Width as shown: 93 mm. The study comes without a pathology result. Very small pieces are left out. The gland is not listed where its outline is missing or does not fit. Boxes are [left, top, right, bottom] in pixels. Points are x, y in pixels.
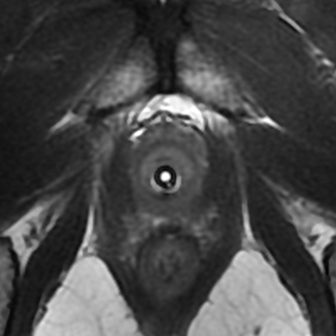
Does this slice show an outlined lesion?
No.
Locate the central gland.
Box [134, 137, 200, 202].
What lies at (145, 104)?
The periprostatic fat.
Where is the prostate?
Box [127, 117, 212, 227].
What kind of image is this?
T2-weighted prostate MRI, transverse slice.
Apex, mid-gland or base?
Apex.